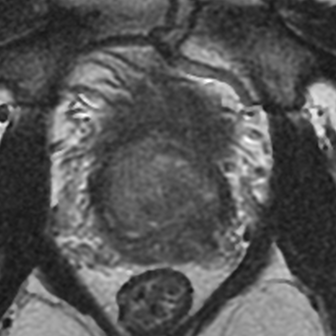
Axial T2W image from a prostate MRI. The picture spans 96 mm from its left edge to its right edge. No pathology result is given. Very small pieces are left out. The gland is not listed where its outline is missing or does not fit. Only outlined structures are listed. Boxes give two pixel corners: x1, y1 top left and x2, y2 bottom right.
Prostate gland: box x1=94 y1=135 x2=228 y2=264. This slice has no outlined lesion. The gland measures 38 mm transverse by 37 mm anteroposterior on this slice.